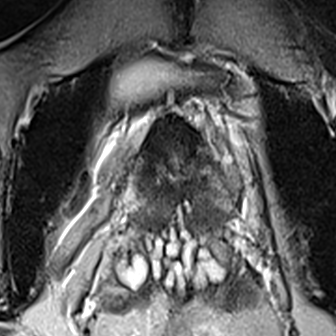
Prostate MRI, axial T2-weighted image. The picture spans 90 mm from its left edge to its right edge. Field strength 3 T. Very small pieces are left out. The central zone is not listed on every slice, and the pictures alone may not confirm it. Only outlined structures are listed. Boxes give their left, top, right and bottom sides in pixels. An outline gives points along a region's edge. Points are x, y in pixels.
{"peripheral zone (PZ)": "right outline (139, 154) (144, 154) (144, 175) (148, 181) (176, 203) (176, 213) (167, 228) (142, 226) (122, 195) (122, 178); left box left=195, top=166, right=237, bottom=223", "transition zone": "box left=150, top=139, right=211, bottom=180", "central zone": "outline (145, 169) (157, 169) (174, 180) (207, 178) (208, 182) (198, 195) (179, 199) (150, 182) (144, 176)", "transition zone share": "about 30% of the gland's area", "peripheral zone signal": "hyperintense to the transition zone"}